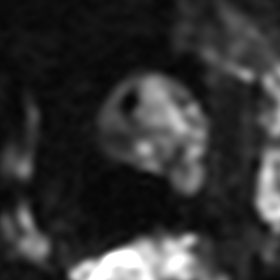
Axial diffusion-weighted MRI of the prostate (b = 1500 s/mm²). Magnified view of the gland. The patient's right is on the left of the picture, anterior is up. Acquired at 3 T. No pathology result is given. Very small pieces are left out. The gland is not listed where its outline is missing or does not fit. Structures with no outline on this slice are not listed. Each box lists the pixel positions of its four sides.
Findings: Prostate gland: box left=95, top=70, right=214, bottom=193. The lesion (left side of the gland, crossing the midline): box left=133, top=79, right=201, bottom=179. It occupies about 45% of the gland on this slice. Relative to the tissue around it, it is markedly hyperintense.